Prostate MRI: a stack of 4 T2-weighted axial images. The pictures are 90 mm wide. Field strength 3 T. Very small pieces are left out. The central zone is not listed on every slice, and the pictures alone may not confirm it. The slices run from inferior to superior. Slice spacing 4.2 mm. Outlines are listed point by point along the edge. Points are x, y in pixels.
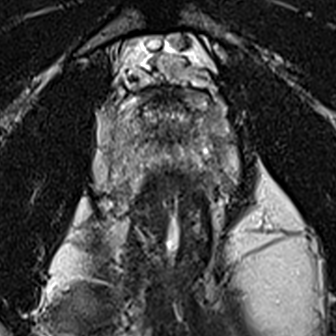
Picture 1. Position of the peripheral zone: outline (128, 98) (138, 105) (138, 118) (142, 126) (153, 139) (161, 143) (181, 143) (196, 132) (196, 122) (191, 111) (191, 100) (196, 98) (209, 113) (213, 126) (213, 148) (209, 159) (195, 171) (168, 171) (131, 165) (112, 134) (112, 121) (116, 119) (118, 107).
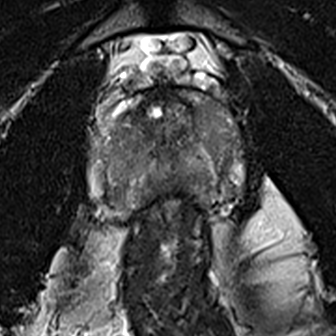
Picture 2. Position of the transition zone (TZ): outline (157, 102) (185, 102) (196, 115) (190, 139) (168, 152) (150, 148) (135, 122) (140, 106).
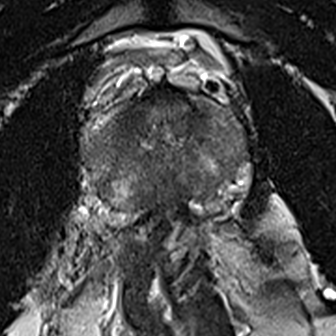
Picture 3. Position of the transition zone (TZ): outline (148, 99) (197, 110) (197, 142) (184, 157) (147, 157) (130, 144) (132, 109).
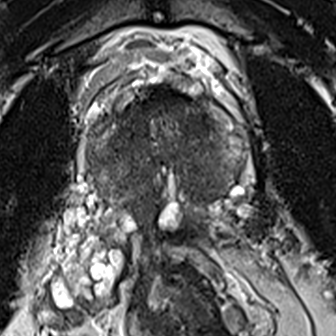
Picture 4. Position of the transition zone (TZ): outline (146, 99) (199, 104) (207, 115) (206, 139) (190, 151) (148, 153) (128, 129) (134, 107).
Largest cross-section on picture 3: 43 x 32 mm (transverse x anteroposterior). The transition zone accounts for about 20% of the outlined gland volume.